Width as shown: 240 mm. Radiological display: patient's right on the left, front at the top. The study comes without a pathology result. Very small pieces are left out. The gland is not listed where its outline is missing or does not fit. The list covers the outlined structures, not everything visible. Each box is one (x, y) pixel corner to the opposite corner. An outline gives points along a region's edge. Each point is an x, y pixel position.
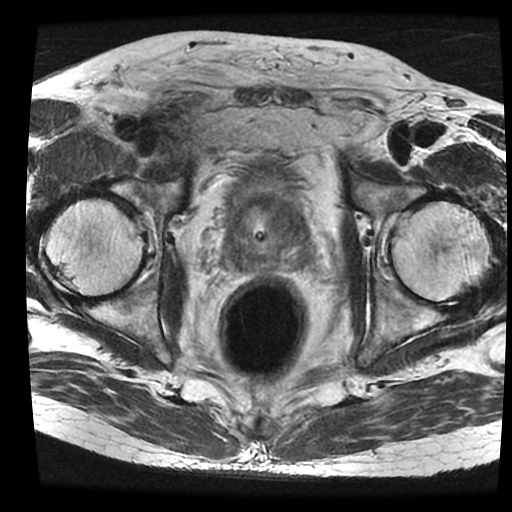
Findings: Axial T2W image from a prostate MRI. The prostate gland is at box (215, 191) to (322, 280). The periprostatic adipose tissue appears in 2 pieces: outline 207,152 232,161 240,177 227,194 227,208 212,240 214,272 192,314 183,270 187,205 192,166; outline 320,148 334,154 344,176 345,206 340,236 345,276 340,281 321,220 309,206 306,186 296,170 300,156. It is outlined on both sides of the prostate. Lesion 1 (left side of the gland, in 2 parts on this slice): box (263, 201) to (314, 249); box (289, 247) to (316, 270). It occupies about 30% of the gland on this slice. Relative to the tissue around it, it is mildly hypointense. Lesion 2 is in the right posterior gland, at box (225, 242) to (256, 276). It measures 19 x 11 mm.